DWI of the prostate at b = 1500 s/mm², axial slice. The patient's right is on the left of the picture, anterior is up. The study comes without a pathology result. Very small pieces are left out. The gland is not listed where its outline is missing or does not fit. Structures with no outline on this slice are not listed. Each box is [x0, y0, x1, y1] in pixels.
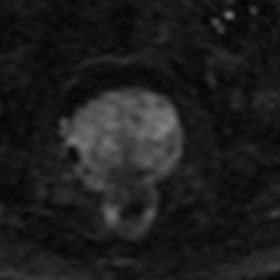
- Position of the prostate: box [56, 79, 190, 201].
- No lesion is outlined on this slice.